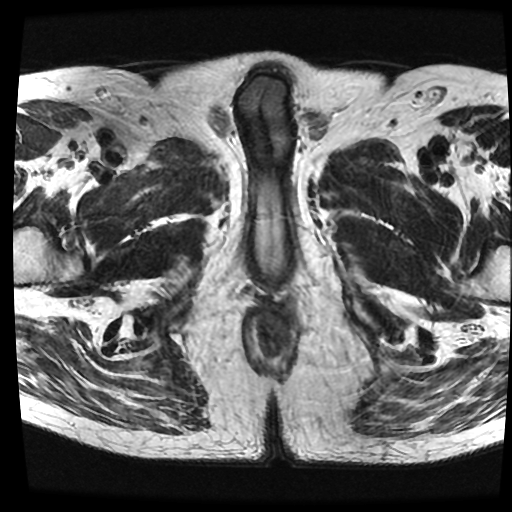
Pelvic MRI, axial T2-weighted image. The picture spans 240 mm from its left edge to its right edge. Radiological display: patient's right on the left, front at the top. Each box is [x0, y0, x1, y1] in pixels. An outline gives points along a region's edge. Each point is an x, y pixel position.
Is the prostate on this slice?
The prostate is not on this slice. The slice is inferior to the prostate apex.